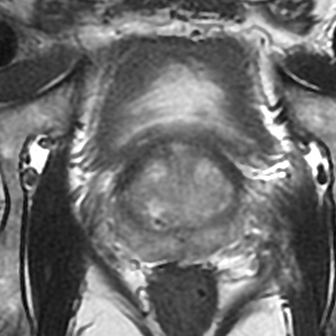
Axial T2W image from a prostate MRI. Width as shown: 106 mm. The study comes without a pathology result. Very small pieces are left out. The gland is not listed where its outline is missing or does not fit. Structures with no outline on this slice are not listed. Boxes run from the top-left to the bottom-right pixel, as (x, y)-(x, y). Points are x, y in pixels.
{"level": "base", "prostate gland": "box (106, 133)-(249, 259)", "central gland": "(177, 186)", "lesion": "none outlined", "gland size": "45 x 40 mm (transverse x anteroposterior)"}